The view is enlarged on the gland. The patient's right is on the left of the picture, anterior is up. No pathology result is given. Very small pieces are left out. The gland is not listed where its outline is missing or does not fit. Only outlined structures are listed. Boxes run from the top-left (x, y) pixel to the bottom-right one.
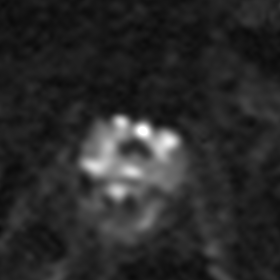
Axial diffusion-weighted MRI of the prostate (b = 1500 s/mm²). Position of the prostate: box (73, 95) to (201, 203). The lesion (anterior gland on both sides of the midline): box (97, 107) to (189, 159). It takes up about 25% of the gland's cross-section. It is hyperintense to the adjacent prostate tissue.